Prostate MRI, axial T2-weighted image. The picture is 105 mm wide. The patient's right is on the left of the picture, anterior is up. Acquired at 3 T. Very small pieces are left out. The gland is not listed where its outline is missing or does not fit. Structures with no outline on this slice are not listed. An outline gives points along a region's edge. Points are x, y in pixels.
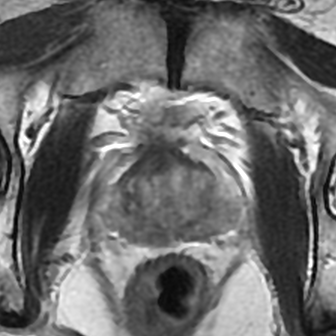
Position of the prostate: outline 158,137 210,140 231,156 249,202 237,235 151,252 106,228 95,202 98,169 114,151. Position of the central gland: outline 158,149 178,149 217,176 204,214 171,231 136,225 118,200 124,170. Periprostatic adipose tissue: outline 130,82 201,85 229,92 239,102 254,140 254,195 247,201 245,183 233,161 209,141 159,138 127,146 105,161 90,186 93,222 88,247 82,254 56,257 53,242 77,192 89,127 105,99. It lies anterior to and on both sides of the gland, more on the right. Anterior midline fat thickness: 16 mm. This slice has no outlined lesion. On this slice the prostate is 47 mm wide and 35 mm front to back.